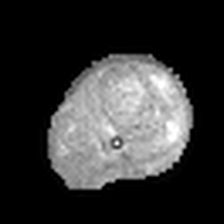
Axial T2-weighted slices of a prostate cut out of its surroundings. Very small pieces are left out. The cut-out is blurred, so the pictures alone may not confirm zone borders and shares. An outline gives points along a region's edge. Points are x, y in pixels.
Picture 1. Position of the central gland: outline 111,54 150,54 171,68 193,106 193,127 165,155 100,169 79,162 65,148 58,134 58,106 93,61.
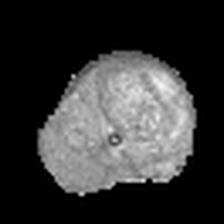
Picture 2. Central gland: outline 113,51 141,51 175,68 193,96 196,128 151,162 131,169 93,169 65,151 52,116 72,76.
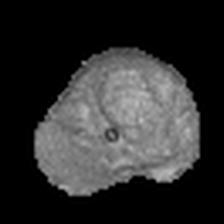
Picture 3. Position of the central gland: outline 113,47 138,48 172,65 193,93 200,126 186,148 165,162 144,169 80,169 51,147 44,119 82,62.
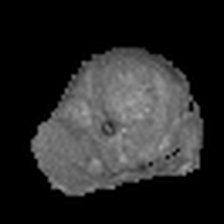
Picture 4. Central gland: outline 117,47 160,54 185,74 190,125 183,144 165,162 99,175 80,169 58,151 51,140 51,114 82,62.
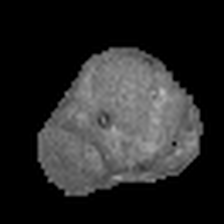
Picture 5. Position of the central gland: outline 113,47 138,48 162,61 186,89 193,114 172,152 148,169 91,176 51,147 51,114 82,65.
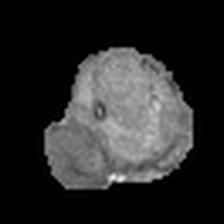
Picture 6. Position of the central gland: outline 113,46 150,54 172,72 187,103 183,134 148,169 82,173 58,151 58,123 71,100 79,65 89,55.
{"central gland": "about 75% of the outlined gland", "peripheral zone": "about 25% of the outlined gland"}